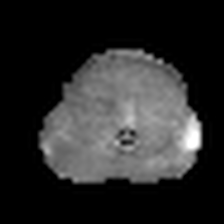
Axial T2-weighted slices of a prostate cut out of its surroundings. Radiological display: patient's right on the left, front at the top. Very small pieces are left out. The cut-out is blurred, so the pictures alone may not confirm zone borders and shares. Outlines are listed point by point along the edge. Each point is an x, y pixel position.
Picture 1. Position of the peripheral zone: outline 60,104 63,118 76,140 123,159 146,159 166,149 177,138 189,108 202,128 196,163 181,178 161,179 156,183 132,183 122,178 104,183 74,183 60,178 45,164 39,148 44,118.
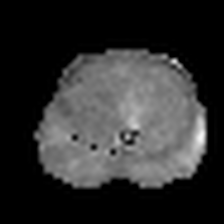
Picture 2. The peripheral zone is at outline 56,94 63,123 76,140 128,159 170,154 187,137 199,104 206,109 206,153 190,178 175,179 161,188 142,188 122,178 99,188 75,188 45,173 39,162 35,132.
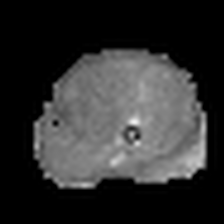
Picture 3. The peripheral zone is at outline 45,103 53,105 54,124 60,130 70,131 76,140 90,141 102,150 128,150 147,159 185,149 202,128 205,114 206,167 190,178 171,179 166,183 109,178 94,188 60,188 44,176 34,156 34,124 43,114.
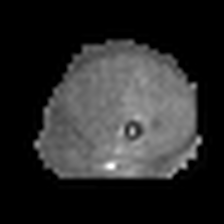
Picture 4. The peripheral zone is at outline 56,89 63,123 94,149 123,159 170,159 200,136 196,158 171,178 60,178 44,167 35,149 44,109.
The central gland accounts for about 65% of the outlined gland volume.